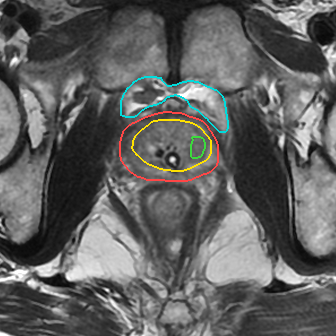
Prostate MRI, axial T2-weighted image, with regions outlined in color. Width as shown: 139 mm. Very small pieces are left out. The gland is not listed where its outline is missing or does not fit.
{"yellow": "central gland", "cyan": "periprostatic adipose tissue", "red": "prostate", "green": "a lesion in the left central gland"}